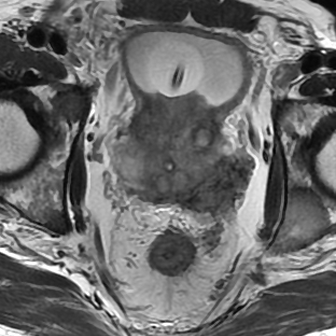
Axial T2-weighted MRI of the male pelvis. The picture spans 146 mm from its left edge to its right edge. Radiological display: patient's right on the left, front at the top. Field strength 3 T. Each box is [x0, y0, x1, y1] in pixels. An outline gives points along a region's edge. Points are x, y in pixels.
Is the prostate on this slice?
Yes.
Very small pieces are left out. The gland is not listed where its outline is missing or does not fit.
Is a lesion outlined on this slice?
Yes, one.
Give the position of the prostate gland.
Outline 164,98 187,98 217,109 239,139 262,155 263,169 248,205 228,224 192,221 151,208 119,189 104,157 105,143 115,124 140,103.
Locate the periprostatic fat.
Outline 118,60 120,73 131,91 131,107 103,134 100,147 100,154 112,193 118,203 118,225 108,251 107,261 102,261 97,249 96,217 87,198 89,167 87,138 95,112 107,87 110,72; outline 258,79 266,84 274,111 275,161 266,195 261,239 232,267 237,224 250,206 252,189 263,168 262,156 239,140 232,128 232,117 242,95.
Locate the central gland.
Outline 156,103 213,112 224,127 224,143 186,147 142,142 134,114.
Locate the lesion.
Outline 165,147 198,147 222,155 248,150 258,168 243,188 243,203 227,215 201,215 151,196 144,185 149,158.
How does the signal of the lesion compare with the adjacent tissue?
Mildly hypointense.
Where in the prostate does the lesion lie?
In the prostate region, mostly left of the midline.